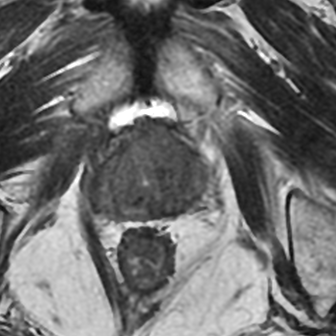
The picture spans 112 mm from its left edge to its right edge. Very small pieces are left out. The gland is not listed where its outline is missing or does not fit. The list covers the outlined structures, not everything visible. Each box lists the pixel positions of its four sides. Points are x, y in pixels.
Axial T2-weighted MRI of the prostate. Level: mid-gland. Prostate gland: box left=83, top=116, right=219, bottom=231. Periprostatic fat: (133, 104). It is outlined anterior to the prostate. The lesion is in the left side of the gland, at box left=147, top=145, right=212, bottom=226. It measures 28 x 19 mm. It occupies about 30% of the gland on this slice. Relative to the tissue around it, it is mildly hypointense. The gland measures 45 mm transverse by 38 mm anteroposterior on this slice.